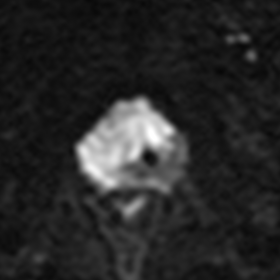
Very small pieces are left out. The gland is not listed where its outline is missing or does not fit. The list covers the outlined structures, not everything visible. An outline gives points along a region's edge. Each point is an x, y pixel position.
DWI of the prostate at b = 1500 s/mm², axial slice. The prostate gland is at outline 126,94 151,95 196,136 193,171 174,197 92,197 70,168 74,136 112,98. The lesion is in the right side of the gland, crossing the midline, at outline 132,101 145,102 172,126 172,148 161,153 147,150 145,162 114,186 88,183 77,168 77,147 102,115. It occupies about 55% of the gland on this slice. It is markedly hyperintense to the adjacent prostate tissue.